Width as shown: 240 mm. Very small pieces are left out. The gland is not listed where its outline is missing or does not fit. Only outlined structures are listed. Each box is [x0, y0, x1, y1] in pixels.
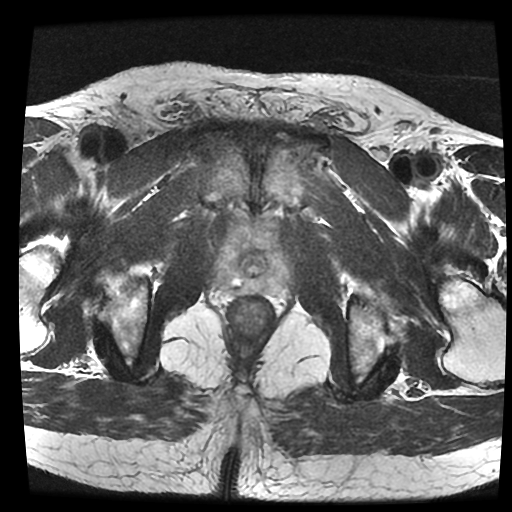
Findings: Axial T2-weighted MRI of the prostate. This slice is at the apex. Prostate gland: box [216, 219, 290, 295]. This slice has no outlined lesion.